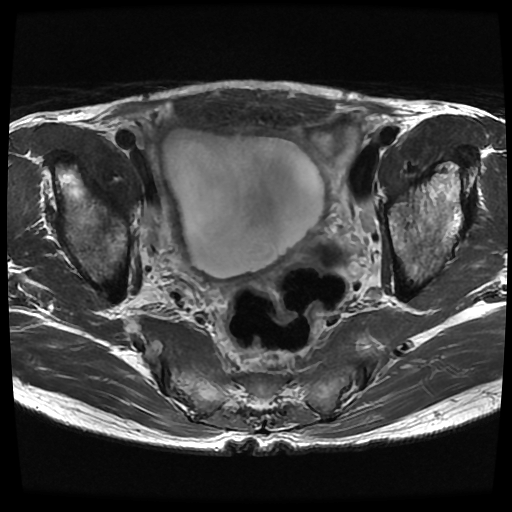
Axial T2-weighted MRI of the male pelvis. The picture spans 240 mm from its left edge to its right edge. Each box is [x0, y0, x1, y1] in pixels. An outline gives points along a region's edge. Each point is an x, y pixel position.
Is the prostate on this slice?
This slice does not pass through the prostate. The slice lies above the base of the gland.